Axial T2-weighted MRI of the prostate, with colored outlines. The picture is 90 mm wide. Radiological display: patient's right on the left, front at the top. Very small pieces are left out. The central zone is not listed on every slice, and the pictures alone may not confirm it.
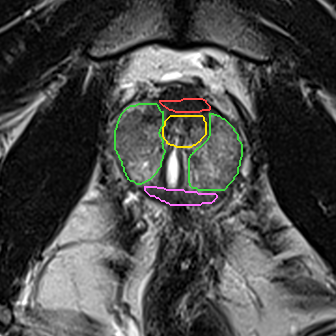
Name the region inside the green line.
The peripheral zone.
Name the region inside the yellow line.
The transition zone (TZ).
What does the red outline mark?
The anterior fibromuscular stroma.
The transition zone makes up about 15% of the gland's cross-section.